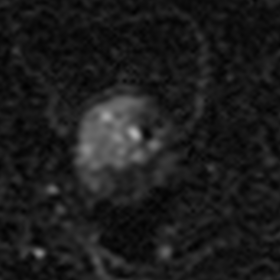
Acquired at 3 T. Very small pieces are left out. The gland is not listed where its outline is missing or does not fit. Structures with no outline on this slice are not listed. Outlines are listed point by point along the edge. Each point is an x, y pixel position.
DWI of the prostate at b = 1500 s/mm², axial slice. Prostate gland: outline 107,83 155,83 168,96 178,119 175,172 168,186 145,206 95,206 72,193 58,172 58,126 71,109. The lesion (right side of the gland, crossing the midline): outline 101,99 128,99 139,110 133,127 139,155 136,174 89,177 71,166 74,133. It takes up about 35% of the gland's cross-section. It is markedly hyperintense to the adjacent prostate tissue.